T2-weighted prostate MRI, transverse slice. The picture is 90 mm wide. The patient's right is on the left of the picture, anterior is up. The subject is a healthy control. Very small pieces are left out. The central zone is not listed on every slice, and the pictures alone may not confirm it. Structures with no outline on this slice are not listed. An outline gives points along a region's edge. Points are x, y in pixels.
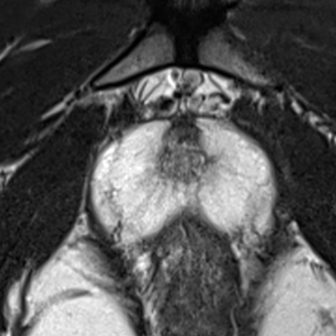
Findings: Position of the peripheral zone (PZ): outline 197,117 234,127 271,155 269,205 248,229 216,229 198,210 184,210 159,236 140,246 121,246 102,229 92,204 92,176 103,152 144,123 168,121 167,144 156,156 159,177 176,188 195,188 212,160. Position of the transition zone (TZ): outline 171,138 196,140 210,150 211,163 196,189 158,176 155,156. Position of the anterior fibromuscular stroma (AFMS): outline 185,113 190,113 202,127 200,138 167,139 167,130 172,125 171,118. The peripheral zone is hyperintense to the transition zone.